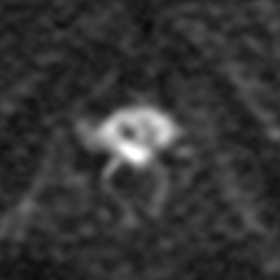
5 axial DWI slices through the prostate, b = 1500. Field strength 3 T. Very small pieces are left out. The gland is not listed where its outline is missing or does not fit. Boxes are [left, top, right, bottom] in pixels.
Picture 1. Prostate: box [80, 89, 203, 176].
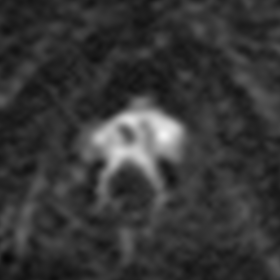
Picture 2. The prostate is at box [72, 89, 194, 176]. The lesion is in the left side of the gland, at box [142, 106, 185, 163].
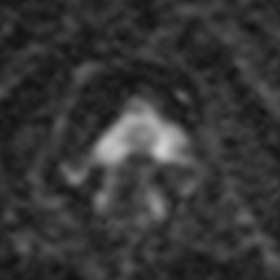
Picture 3. Position of the prostate: box [76, 84, 203, 181]. The lesion (left posterior gland): box [142, 124, 194, 167].
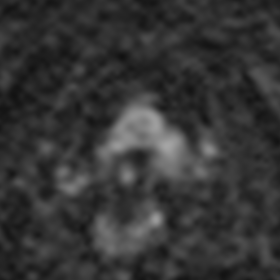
Picture 4. Position of the prostate: box [93, 89, 212, 202]. The lesion is in the left side of the gland, crossing the midline, at box [142, 124, 207, 181].
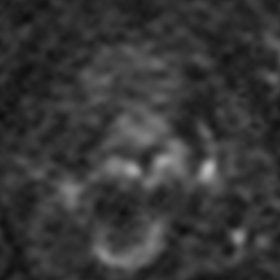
Picture 5. Prostate: box [72, 93, 203, 202].
Summary: The prostate has its largest area on picture 5. The lesion: left side of the gland, outlined on pictures 2 to 4, largest on picture 4; hyperintense to the adjacent tissue on picture 4.